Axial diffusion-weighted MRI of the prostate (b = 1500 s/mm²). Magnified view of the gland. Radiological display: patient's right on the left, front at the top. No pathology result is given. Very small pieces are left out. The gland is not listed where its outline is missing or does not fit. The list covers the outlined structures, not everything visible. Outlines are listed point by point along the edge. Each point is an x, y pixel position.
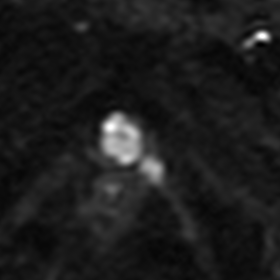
- Prostate gland: outline 105,100 136,103 158,121 166,157 154,173 106,177 82,161 79,129.
- The lesion (right side of the gland, crossing the midline): outline 108,108 130,108 144,122 148,146 133,172 111,172 93,153 93,127. It occupies about 55% of the gland on this slice.